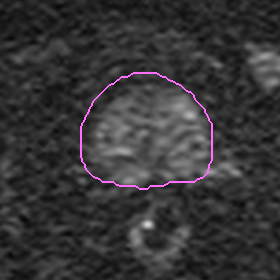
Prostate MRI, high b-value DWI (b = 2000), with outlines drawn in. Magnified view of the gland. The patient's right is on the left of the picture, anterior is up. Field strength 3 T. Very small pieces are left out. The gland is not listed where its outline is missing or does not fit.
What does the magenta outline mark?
The prostate.